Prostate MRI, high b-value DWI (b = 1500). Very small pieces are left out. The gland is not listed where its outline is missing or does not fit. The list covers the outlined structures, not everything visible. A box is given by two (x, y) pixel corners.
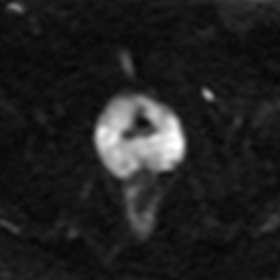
- Position of the prostate gland: box (88, 88)-(194, 183).
- The lesion (left side of the gland): box (145, 117)-(185, 171). Relative to the tissue around it, it is hyperintense.